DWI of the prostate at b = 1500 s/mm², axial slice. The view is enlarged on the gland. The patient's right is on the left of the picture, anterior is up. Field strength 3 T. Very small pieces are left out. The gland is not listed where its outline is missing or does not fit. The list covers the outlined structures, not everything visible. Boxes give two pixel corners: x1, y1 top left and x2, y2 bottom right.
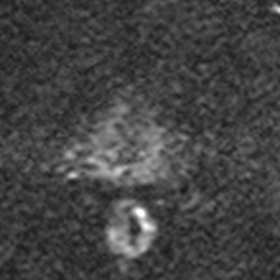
{"prostate gland": "box x1=66 y1=101 x2=206 y2=198", "lesion": "none outlined"}